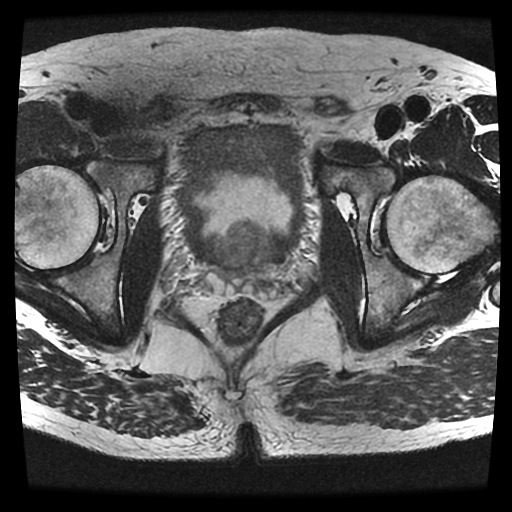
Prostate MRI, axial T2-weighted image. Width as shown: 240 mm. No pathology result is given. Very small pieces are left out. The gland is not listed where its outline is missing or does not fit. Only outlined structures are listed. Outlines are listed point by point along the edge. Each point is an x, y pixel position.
{"level": "base", "prostate": "outline (234, 221) (260, 226) (263, 248) (247, 270) (226, 274) (211, 264) (208, 246)", "lesion": "none outlined"}